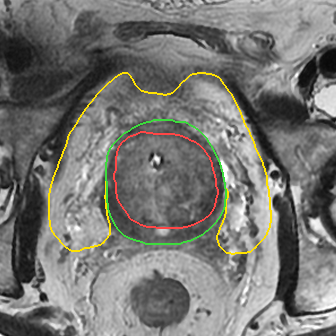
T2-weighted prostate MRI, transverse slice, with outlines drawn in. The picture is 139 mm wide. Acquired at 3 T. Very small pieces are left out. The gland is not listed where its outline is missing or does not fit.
- The red line outlines the central gland.
- The yellow line outlines the periprostatic adipose tissue.
- Outlined in green: the prostate gland.
The gland measures 49 mm transverse by 50 mm anteroposterior on this slice. The central gland makes up about 70% of the gland's cross-section.